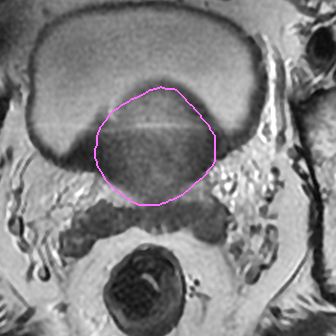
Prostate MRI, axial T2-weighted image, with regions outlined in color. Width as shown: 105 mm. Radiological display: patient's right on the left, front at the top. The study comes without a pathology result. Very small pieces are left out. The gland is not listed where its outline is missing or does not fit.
Outlines: Outlined in magenta: the prostate gland.
Level: base.